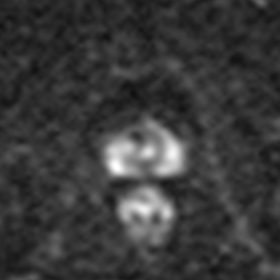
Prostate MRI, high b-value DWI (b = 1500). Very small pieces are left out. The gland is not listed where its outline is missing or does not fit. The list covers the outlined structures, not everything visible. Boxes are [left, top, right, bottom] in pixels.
{"prostate gland": "box [95, 104, 199, 188]", "lesion": "none outlined"}